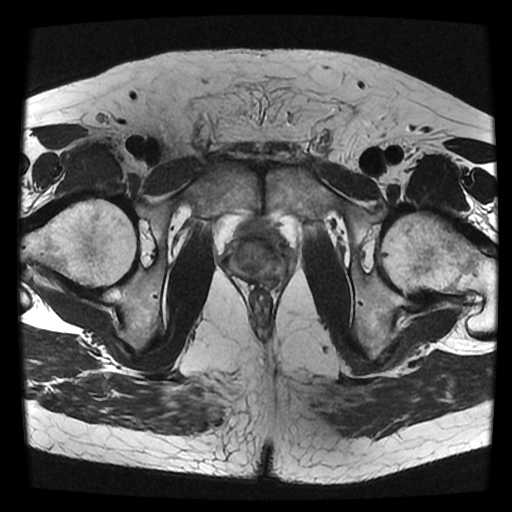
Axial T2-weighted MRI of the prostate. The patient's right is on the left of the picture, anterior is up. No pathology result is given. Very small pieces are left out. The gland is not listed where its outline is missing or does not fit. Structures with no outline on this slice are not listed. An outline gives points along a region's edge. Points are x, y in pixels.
Level: mid-gland. The prostate gland is at outline (246, 217) (274, 221) (296, 242) (297, 262) (281, 285) (261, 287) (226, 271) (222, 248). The periprostatic adipose tissue is at outline (242, 206) (288, 210) (301, 214) (308, 223) (308, 237) (302, 252) (295, 239) (285, 228) (262, 216) (248, 216) (235, 224) (231, 237) (222, 245) (220, 253) (216, 254) (213, 226) (217, 216) (229, 209). It is outlined anterior to and on both sides of the prostate. Its area is about 0.5 times that of the gland on this slice. The lesion lies in the left anterior gland, crossing the midline: outline (254, 222) (276, 228) (285, 235) (294, 249) (294, 259) (288, 267) (263, 244) (237, 235) (237, 229) (242, 224). It takes up about 30% of the gland's cross-section.